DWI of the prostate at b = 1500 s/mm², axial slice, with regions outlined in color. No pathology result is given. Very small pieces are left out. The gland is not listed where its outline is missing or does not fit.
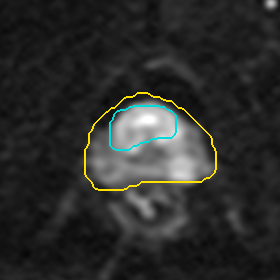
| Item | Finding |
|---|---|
| Yellow | prostate |
| Cyan | a lesion in the right anterior gland, crossing the midline |
Relative to the tissue around it, the lesion is hyperintense.